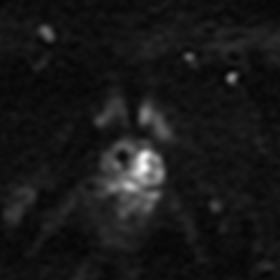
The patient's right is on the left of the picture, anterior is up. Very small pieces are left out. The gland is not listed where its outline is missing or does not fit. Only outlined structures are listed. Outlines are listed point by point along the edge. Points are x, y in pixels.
Prostate MRI, high b-value DWI (b = 1500). Prostate gland: outline (126, 128) (154, 134) (173, 156) (177, 180) (169, 192) (142, 201) (105, 201) (92, 191) (88, 169) (95, 153). The lesion is in the left side of the gland, at outline (133, 143) (145, 143) (155, 150) (152, 182) (147, 186) (133, 183) (125, 169) (125, 151). Relative to the tissue around it, it is markedly hyperintense.